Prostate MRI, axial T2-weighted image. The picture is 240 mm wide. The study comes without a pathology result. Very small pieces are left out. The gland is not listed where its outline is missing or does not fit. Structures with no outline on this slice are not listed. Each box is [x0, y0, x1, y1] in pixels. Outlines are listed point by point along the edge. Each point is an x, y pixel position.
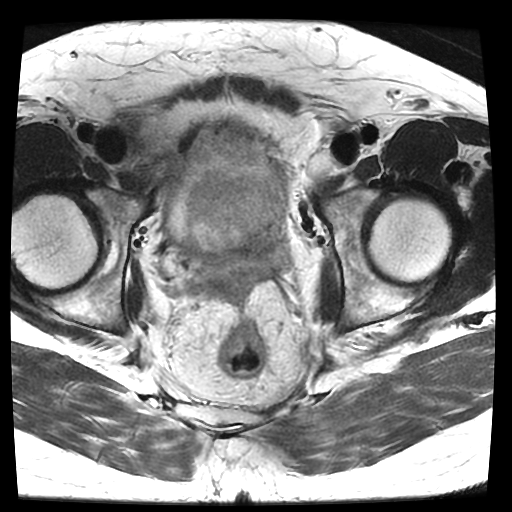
- The periprostatic adipose tissue appears in 2 pieces: outline 154,211 161,212 161,228 166,239 187,252 183,274 187,296 165,319 162,364 151,354 148,300 140,274 141,252; outline 295,198 299,209 300,232 317,241 326,250 321,294 323,324 320,330 313,329 303,317 298,283 298,271 302,262 300,250 284,225 284,213. It lies on both sides of the gland.
- The lesion (prostate region, across the midline): box [187, 225, 296, 309]. It measures 54 x 28 mm.